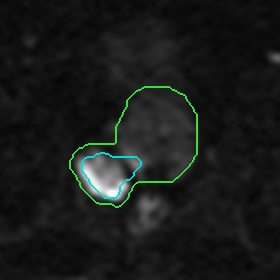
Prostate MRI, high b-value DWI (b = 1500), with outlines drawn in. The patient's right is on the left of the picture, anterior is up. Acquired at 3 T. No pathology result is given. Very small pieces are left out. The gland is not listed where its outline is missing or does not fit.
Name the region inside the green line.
The prostate gland.
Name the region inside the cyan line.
A lesion in the right posterior gland.
The lesion is markedly hyperintense to the adjacent prostate tissue.